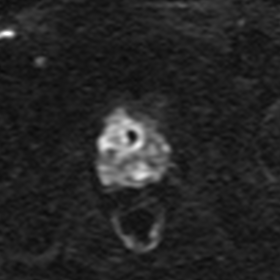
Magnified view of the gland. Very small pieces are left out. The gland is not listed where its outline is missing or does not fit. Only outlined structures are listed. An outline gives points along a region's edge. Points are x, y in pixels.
{"study": "Prostate MRI, high b-value DWI (b = 1500)", "prostate": "outline (122, 87) (137, 90) (175, 134) (178, 169) (170, 185) (146, 197) (108, 202) (99, 199) (88, 185) (88, 140) (96, 102)", "lesion": "gland on both sides of the midline; outline (120, 100) (148, 124) (148, 152) (141, 156) (162, 168) (159, 179) (152, 183) (138, 183) (129, 177) (135, 159) (107, 155) (99, 147) (107, 110); about 35% of the gland's cross-section; markedly hyperintense to the adjacent tissue"}